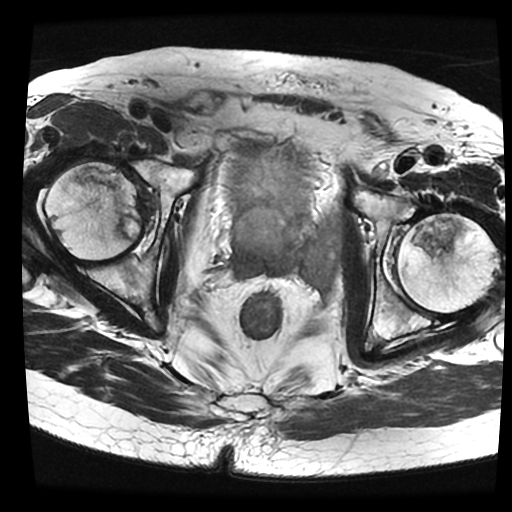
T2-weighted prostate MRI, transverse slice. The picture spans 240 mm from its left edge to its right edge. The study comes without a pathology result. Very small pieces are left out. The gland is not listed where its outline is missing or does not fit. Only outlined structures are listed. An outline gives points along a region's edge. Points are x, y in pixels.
- This slice is at the base.
- The prostate gland is at outline (251, 202) (273, 202) (289, 212) (311, 208) (317, 216) (329, 207) (348, 213) (350, 267) (328, 310) (294, 279) (248, 285) (229, 278) (225, 256) (233, 222).
- The periprostatic fat is at outline (213, 183) (222, 184) (223, 202) (230, 216) (231, 244) (223, 260) (228, 284) (207, 285) (191, 294) (177, 295) (180, 271) (197, 220) (198, 195) (205, 186). It lies to the right of the gland.
- The lesion (left side of the gland, crossing the midline): outline (332, 211) (340, 212) (344, 219) (345, 259) (326, 304) (314, 288) (298, 276) (297, 267) (274, 279) (266, 278) (264, 274) (244, 279) (231, 276) (229, 261) (235, 247) (279, 259) (283, 255) (283, 230) (292, 217) (309, 212) (315, 226). Size on this slice: 59 x 44 mm. It takes up about 55% of the gland's cross-section.
- On this slice the prostate is 58 mm wide and 50 mm front to back.